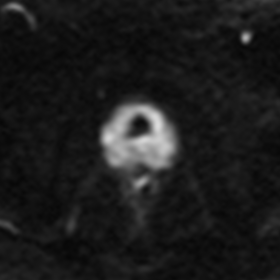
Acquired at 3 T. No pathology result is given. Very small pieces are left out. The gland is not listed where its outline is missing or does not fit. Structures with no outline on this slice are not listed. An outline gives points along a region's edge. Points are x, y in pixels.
Findings: Prostate MRI, high b-value DWI (b = 1500). The prostate is at outline (124, 91) (155, 94) (171, 107) (185, 129) (185, 156) (158, 177) (106, 174) (94, 153) (94, 126) (105, 104). Lesion 1 is in the left side of the gland, at outline (152, 123) (167, 123) (176, 129) (176, 151) (168, 164) (159, 168) (148, 164) (145, 153) (145, 133). Relative to the tissue around it, it is markedly hyperintense. Lesion 2 lies in the right side of the gland: outline (109, 117) (124, 117) (128, 121) (128, 138) (131, 142) (130, 160) (116, 168) (106, 163) (99, 148) (102, 125). It is markedly hyperintense to the adjacent prostate tissue.